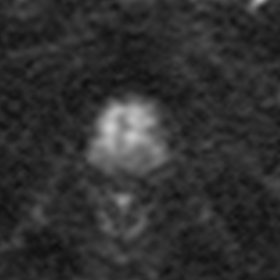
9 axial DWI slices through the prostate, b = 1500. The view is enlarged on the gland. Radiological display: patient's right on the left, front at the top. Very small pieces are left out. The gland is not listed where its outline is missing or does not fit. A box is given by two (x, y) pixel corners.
Picture 1. Prostate gland: box (84, 86)-(173, 190).
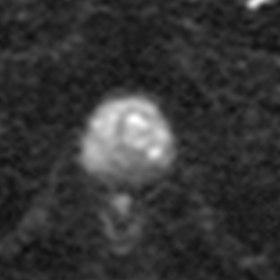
Picture 2. The prostate gland is at box (80, 93)-(173, 186).
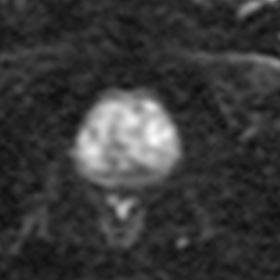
Picture 3. Prostate gland: box (69, 82)-(191, 193).
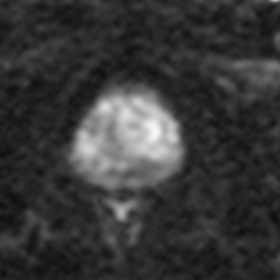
Picture 4. Prostate gland: box (69, 82)-(188, 193).
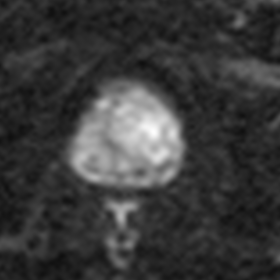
Picture 5. The prostate gland is at box (66, 71)-(191, 193).
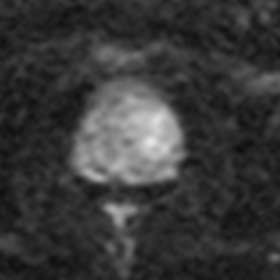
Picture 6. The prostate gland is at box (73, 78)-(188, 190).
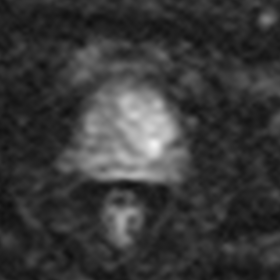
Picture 7. The prostate gland is at box (58, 75)-(198, 193).
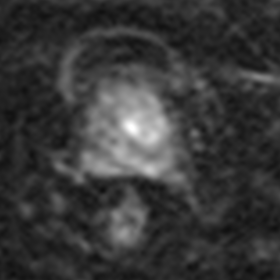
Picture 8. Position of the prostate gland: box (69, 71)-(191, 182).
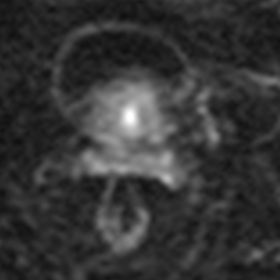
Picture 9. The prostate gland is at box (80, 75)-(188, 157).
{"gland": "largest cross-section on picture 7", "lesion": "none outlined"}